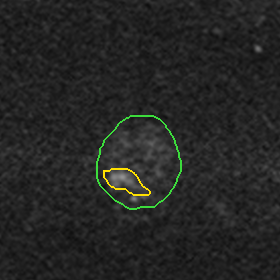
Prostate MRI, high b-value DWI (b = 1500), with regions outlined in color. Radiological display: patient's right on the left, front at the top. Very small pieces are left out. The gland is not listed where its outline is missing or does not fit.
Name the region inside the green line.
The prostate gland.
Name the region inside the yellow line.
A lesion in the right posterior gland, crossing the midline.
Relative to the tissue around it, the lesion is hyperintense.